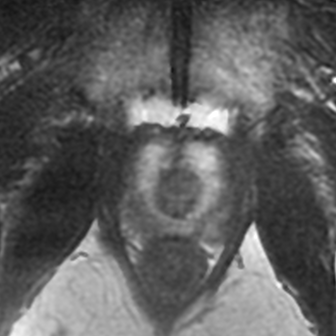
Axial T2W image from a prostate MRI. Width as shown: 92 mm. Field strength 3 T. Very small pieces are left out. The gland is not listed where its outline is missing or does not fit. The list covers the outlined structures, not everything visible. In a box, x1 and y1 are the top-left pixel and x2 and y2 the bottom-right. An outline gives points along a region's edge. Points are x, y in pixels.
{"level": "mid-gland", "prostate": "box x1=123 y1=131 x2=236 y2=242", "central gland": "box x1=156 y1=163 x2=204 y2=220", "periprostatic fat": "outline 141,91 164,93 181,103 192,102 208,93 222,93 231,100 235,117 229,131 222,136 182,126 147,126 124,131 118,124 120,107 127,98; anterior to the gland", "lesion": "right posterior peripheral zone; outline 136,191 151,194 170,224 169,235 158,235 149,228 135,202; 15 x 6 mm", "gland size": "31 x 30 mm (transverse x anteroposterior)", "central gland share": "about 20% of the gland's area"}